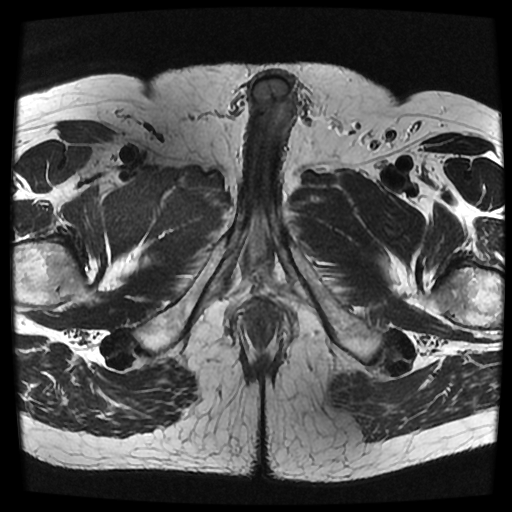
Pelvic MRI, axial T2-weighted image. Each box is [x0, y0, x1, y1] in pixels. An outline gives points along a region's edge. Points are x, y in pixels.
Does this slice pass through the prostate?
This slice does not pass through the prostate. The slice is inferior to the prostate apex.